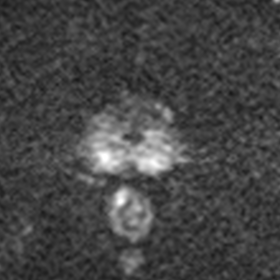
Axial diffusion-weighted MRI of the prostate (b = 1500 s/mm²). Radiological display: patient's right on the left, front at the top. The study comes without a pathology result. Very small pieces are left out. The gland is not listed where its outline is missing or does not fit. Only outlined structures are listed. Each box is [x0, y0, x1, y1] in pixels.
Position of the prostate gland: box [77, 88, 189, 185]. The lesion lies in the posterior gland on both sides of the midline: box [92, 124, 176, 175]. It occupies about 35% of the gland on this slice. It is markedly hyperintense to the adjacent prostate tissue.